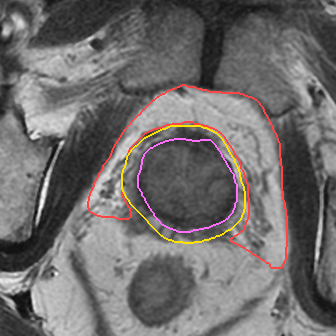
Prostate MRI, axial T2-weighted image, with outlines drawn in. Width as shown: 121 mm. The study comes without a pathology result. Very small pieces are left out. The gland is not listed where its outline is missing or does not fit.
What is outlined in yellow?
The prostate gland.
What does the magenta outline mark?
The central gland.
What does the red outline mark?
The periprostatic fat.
The gland measures 44 mm transverse by 41 mm anteroposterior on this slice. The central gland makes up about 70% of the gland's cross-section.